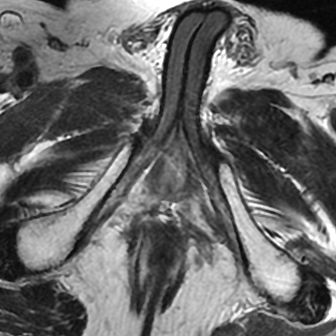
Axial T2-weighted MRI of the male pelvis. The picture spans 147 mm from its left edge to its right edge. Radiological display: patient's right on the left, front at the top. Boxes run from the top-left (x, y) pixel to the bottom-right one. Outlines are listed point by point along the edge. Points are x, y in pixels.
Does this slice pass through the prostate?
The prostate is not on this slice. The slice lies below the apex of the gland.